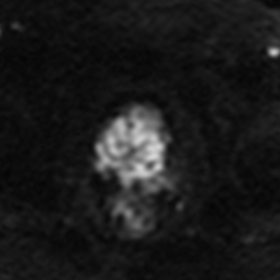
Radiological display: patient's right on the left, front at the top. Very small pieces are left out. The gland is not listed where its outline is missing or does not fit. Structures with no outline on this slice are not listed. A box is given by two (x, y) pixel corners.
Axial diffusion-weighted MRI of the prostate (b = 1500 s/mm²). The lesion is in the prostate region, mostly right of the midline, at box (95, 107)-(165, 197).